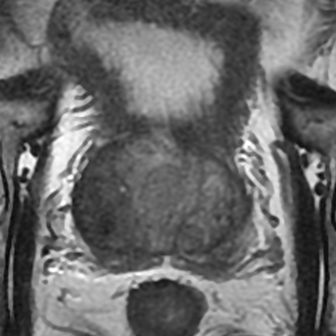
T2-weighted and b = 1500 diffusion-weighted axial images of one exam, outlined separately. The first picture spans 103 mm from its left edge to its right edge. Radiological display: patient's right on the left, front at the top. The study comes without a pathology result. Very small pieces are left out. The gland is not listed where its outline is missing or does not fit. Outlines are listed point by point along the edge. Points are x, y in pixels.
T2: lesion at outline (83, 169) (101, 172) (124, 197) (127, 218) (112, 238) (91, 238) (79, 225) (73, 187).
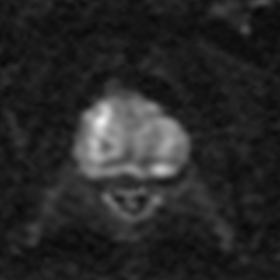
DWI: lesion at outline (96, 95) (114, 100) (121, 118) (121, 148) (104, 163) (87, 162) (79, 145) (83, 108).
The lesion outlined on T2 is in the right side of the gland and measures 22 x 15 mm. The lesion outlined on DWI is in the right side of the gland.